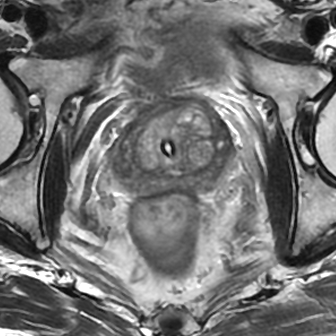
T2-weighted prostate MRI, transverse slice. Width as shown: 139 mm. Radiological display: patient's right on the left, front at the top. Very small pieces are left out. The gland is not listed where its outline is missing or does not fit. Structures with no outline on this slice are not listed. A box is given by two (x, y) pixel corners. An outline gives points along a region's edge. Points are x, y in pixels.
Prostate gland: box (118, 101)-(234, 197). Central gland: box (133, 106)-(215, 179). The periprostatic fat appears in 2 pieces: outline (111, 55) (144, 87) (148, 101) (124, 121) (116, 140) (112, 170) (118, 195) (67, 216) (65, 152) (72, 122) (92, 77); outline (227, 53) (236, 54) (246, 65) (267, 126) (269, 185) (262, 193) (255, 191) (252, 177) (236, 148) (230, 116) (217, 103) (195, 91) (218, 72). It lies on both sides of the gland. Its area is about 1.3 times that of the gland on this slice. The lesion (left central gland): box (184, 144)-(210, 167). It measures 12 x 10 mm. On this slice the prostate is 48 mm wide and 40 mm front to back.